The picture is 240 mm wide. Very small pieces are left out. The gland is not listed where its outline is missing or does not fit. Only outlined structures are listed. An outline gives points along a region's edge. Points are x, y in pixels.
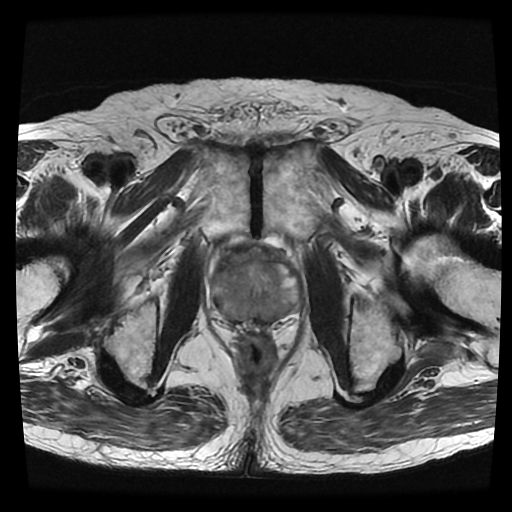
Findings: Prostate MRI, axial T2-weighted image. Position of the prostate gland: outline 256,241 285,247 302,265 305,312 269,329 231,328 211,311 206,283 223,255. Position of the periprostatic fat: outline 227,228 253,233 268,231 287,232 293,235 302,244 304,249 303,261 299,262 290,252 280,246 270,243 269,241 248,240 238,243 227,250 206,272 210,253. It is outlined anterior to the prostate. Anterior midline fat thickness: 3 mm. The lesion lies in the left posterior gland: outline 275,291 287,293 295,301 296,312 288,319 262,325 256,316 256,303 261,297. Size on this slice: 20 x 15 mm. On this slice the prostate is 46 mm wide and 41 mm front to back.